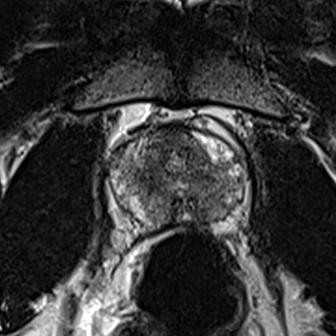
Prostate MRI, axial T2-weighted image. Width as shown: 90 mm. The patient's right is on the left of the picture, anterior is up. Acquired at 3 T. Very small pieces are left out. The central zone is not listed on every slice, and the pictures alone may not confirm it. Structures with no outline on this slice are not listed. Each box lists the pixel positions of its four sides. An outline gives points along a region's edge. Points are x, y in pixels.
{"peripheral zone": "outline (197, 130) (220, 137) (228, 145) (234, 162) (245, 173) (245, 188) (237, 206) (223, 221) (175, 219) (162, 225) (142, 226) (126, 212) (112, 190) (114, 158) (127, 142) (147, 139) (142, 171) (155, 191) (173, 202) (212, 200) (222, 188) (222, 170) (196, 136)", "transition zone": "box left=146, top=129, right=211, bottom=182", "central zone (CZ)": "outline (144, 160) (155, 163) (177, 183) (197, 183) (208, 167) (217, 167) (222, 172) (222, 183) (213, 200) (178, 200) (158, 191) (144, 179)", "peripheral zone signal": "hyperintense to the transition zone"}